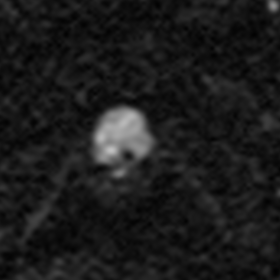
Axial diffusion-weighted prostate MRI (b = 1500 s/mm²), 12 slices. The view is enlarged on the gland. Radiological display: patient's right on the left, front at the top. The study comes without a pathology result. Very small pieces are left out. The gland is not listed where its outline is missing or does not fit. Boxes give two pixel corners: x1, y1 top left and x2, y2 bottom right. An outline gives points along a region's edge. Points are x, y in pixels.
Picture 1. The prostate gland is at box x1=84 y1=96 x2=156 y2=187. The lesion lies in the gland on both sides of the midline: box x1=94 y1=105 x2=146 y2=167.
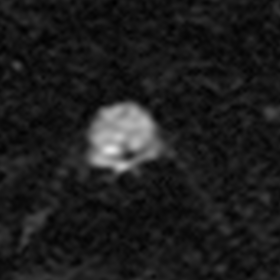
Picture 2. The prostate gland is at box x1=81 y1=92 x2=169 y2=177. The lesion is in the gland on both sides of the midline, at box x1=90 y1=105 x2=156 y2=161.
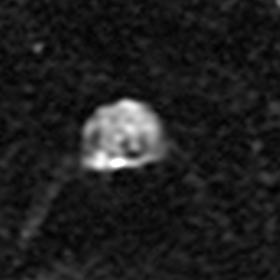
Picture 3. Position of the prostate gland: box x1=68 y1=89 x2=172 y2=187. The lesion lies in the gland on both sides of the midline: box x1=81 y1=105 x2=159 y2=174.
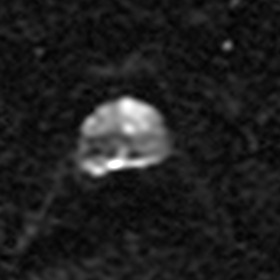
Picture 4. Prostate gland: box x1=77 y1=92 x2=172 y2=183. The lesion is in the right side of the gland, crossing the midline, in 2 parts on this slice, at box x1=84 y1=102 x2=156 y2=141; box x1=84 y1=148 x2=126 y2=174.
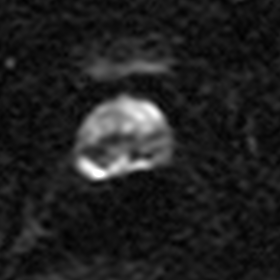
Picture 5. The prostate gland is at box x1=61 y1=83 x2=178 y2=196. The lesion (gland on both sides of the midline, in 2 parts on this slice): box x1=74 y1=151 x2=152 y2=180; box x1=81 y1=102 x2=165 y2=135.
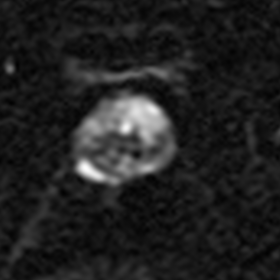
Picture 6. The prostate gland is at box x1=68 y1=89 x2=182 y2=183. The lesion lies in the gland on both sides of the midline, in 2 parts on this slice: box x1=75 y1=151 x2=107 y2=174; box x1=110 y1=99 x2=175 y2=157.
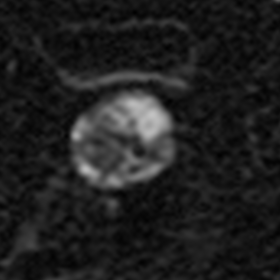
Picture 7. Position of the prostate gland: box x1=61 y1=73 x2=191 y2=193. The lesion (gland on both sides of the midline, in 2 parts on this slice): box x1=74 y1=154 x2=123 y2=180; box x1=107 y1=86 x2=178 y2=151.
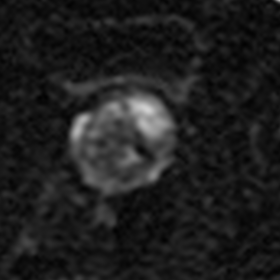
Picture 8. The prostate gland is at box x1=68 y1=76 x2=198 y2=187. The lesion is in the left side of the gland, crossing the midline, at box x1=118 y1=86 x2=182 y2=148.
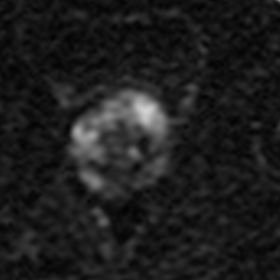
Picture 9. The prostate gland is at box x1=64 y1=79 x2=172 y2=200. The lesion lies in the gland on both sides of the midline: outline 130,96 149,100 162,120 162,140 143,144 125,132 115,132 107,146 107,177 92,180 78,167 71,133.
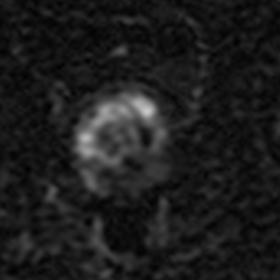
Picture 10. Position of the prostate gland: box x1=64 y1=73 x2=182 y2=213. The lesion (right side of the gland, crossing the midline): outline 124,86 154,89 162,97 162,117 154,125 118,131 104,140 116,173 93,187 78,170 77,145 91,109.
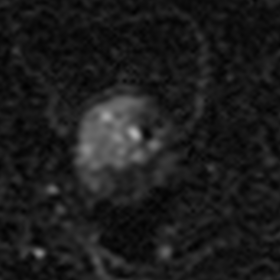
Picture 11. The prostate gland is at box x1=58 y1=83 x2=178 y2=206. The lesion is in the right side of the gland, crossing the midline, at box x1=71 y1=99 x2=139 y2=177.
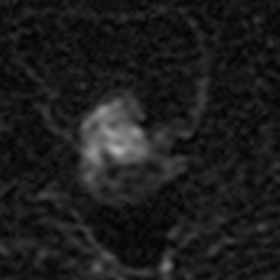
Picture 12. Position of the prostate gland: box x1=75 y1=92 x2=185 y2=200. The lesion (gland on both sides of the midline): box x1=84 y1=105 x2=175 y2=180.
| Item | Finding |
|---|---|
| Gland | largest cross-section on picture 10 |
| Lesion | gland on both sides of the midline; pictures 1 to 12; markedly hyperintense to the adjacent tissue on picture 12 |